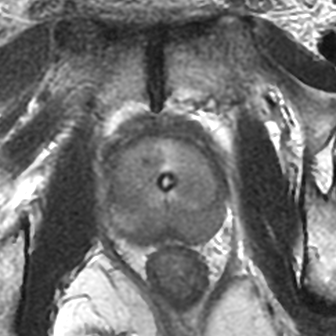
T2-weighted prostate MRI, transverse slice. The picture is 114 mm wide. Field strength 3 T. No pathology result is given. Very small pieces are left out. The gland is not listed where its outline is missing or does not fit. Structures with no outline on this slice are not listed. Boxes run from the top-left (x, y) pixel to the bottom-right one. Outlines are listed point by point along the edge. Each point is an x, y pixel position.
Findings: This slice is at the mid-gland. Position of the prostate gland: box (90, 115) to (236, 252). Central gland: box (113, 137) to (218, 219). Periprostatic adipose tissue: outline 128,94 136,94 148,101 174,94 197,101 219,101 226,105 238,121 241,140 241,155 236,173 231,172 225,149 196,117 186,112 171,109 141,112 121,121 106,140 99,139 95,131 98,115 111,101. It lies anterior to and on both sides of the gland, more on the left. In the midline the fat in front of the gland is 5 mm thick. The lesion lies in the left posterior peripheral zone, crossing the midline: box (134, 201) to (227, 245). It measures 34 x 13 mm. Relative to the tissue around it, it is mildly hypointense. The gland measures 50 mm transverse by 46 mm anteroposterior on this slice.